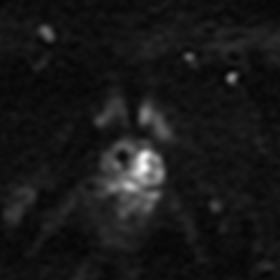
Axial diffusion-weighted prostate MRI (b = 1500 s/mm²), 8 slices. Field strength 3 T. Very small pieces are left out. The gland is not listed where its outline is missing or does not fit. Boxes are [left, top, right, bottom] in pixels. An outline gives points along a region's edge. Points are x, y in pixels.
Picture 1. Position of the prostate gland: box [88, 128, 177, 201]. The lesion (left side of the gland): box [125, 143, 155, 186].
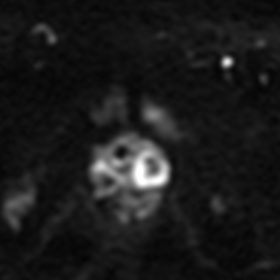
Picture 2. Prostate gland: box [79, 122, 177, 204]. The lesion is in the left side of the gland, at box [125, 143, 171, 189].
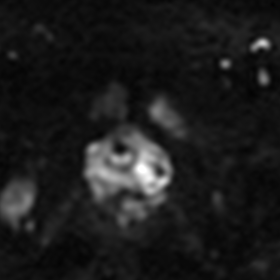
Picture 3. The prostate gland is at box [79, 119, 183, 222]. The lesion lies in the left side of the gland: box [125, 149, 177, 201].
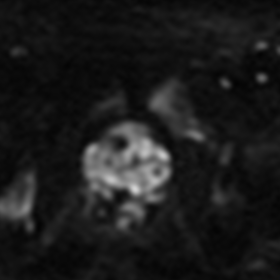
Picture 4. Prostate gland: box [64, 110, 192, 213]. The lesion is in the gland on both sides of the midline, at box [76, 137, 180, 204].
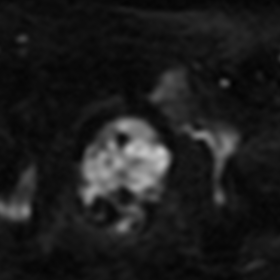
Picture 5. The prostate gland is at box [64, 107, 192, 219]. The lesion (gland on both sides of the midline): box [73, 134, 180, 210].
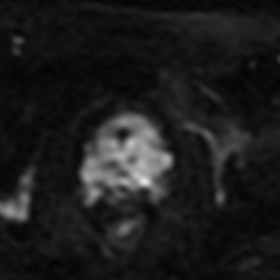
Picture 6. Prostate gland: box [70, 101, 192, 219]. The lesion lies in the gland on both sides of the midline: box [79, 134, 183, 207].
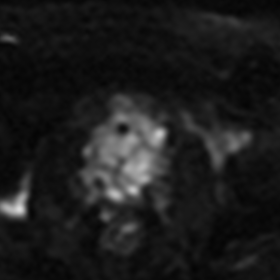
Picture 7. Prostate gland: box [73, 82, 186, 219]. The lesion lies in the gland on both sides of the midline: outline 132,104 146,104 167,116 176,125 177,137 149,194 127,210 108,210 86,188 82,171 86,159 117,158 137,141 128,124.
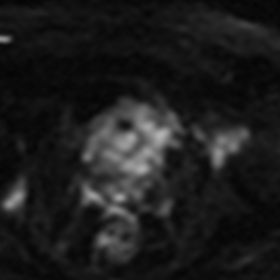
Picture 8. Position of the prostate gland: box [70, 88, 192, 201]. The lesion is in the left side of the gland, at box [113, 98, 180, 180].
Summary: The lesion is in the gland on both sides of the midline, on pictures 1 to 8.